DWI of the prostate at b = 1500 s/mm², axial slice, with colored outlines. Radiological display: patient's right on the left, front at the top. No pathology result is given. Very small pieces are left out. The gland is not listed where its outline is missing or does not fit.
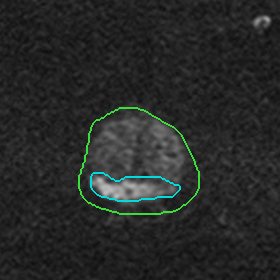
- Outlined in green: the prostate gland.
- Cyan: a lesion in the posterior gland on both sides of the midline.
Relative to the tissue around it, the lesion is markedly hyperintense.